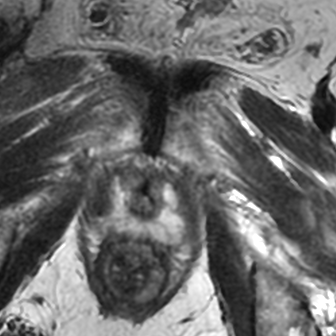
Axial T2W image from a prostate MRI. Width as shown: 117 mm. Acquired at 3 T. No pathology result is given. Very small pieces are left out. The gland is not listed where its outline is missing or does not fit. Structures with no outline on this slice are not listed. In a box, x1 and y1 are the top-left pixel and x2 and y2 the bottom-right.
Findings: This slice is at the apex. Position of the prostate gland: box x1=87 y1=158 x2=195 y2=249. The lesion (anterior gland on both sides of the midline): box x1=118 y1=161 x2=166 y2=200. Size on this slice: 18 x 12 mm. It is mildly hypointense to the adjacent prostate tissue.